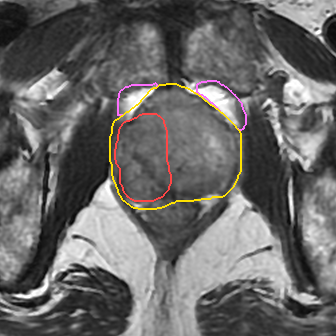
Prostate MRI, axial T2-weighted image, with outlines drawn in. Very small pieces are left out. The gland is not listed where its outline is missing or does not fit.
Magenta: the periprostatic fat. Outlined in yellow: the prostate gland. Outlined in red: a lesion in the right side of the gland.
This slice is at the mid-gland. Relative to the tissue around it, the lesion is mildly hypointense.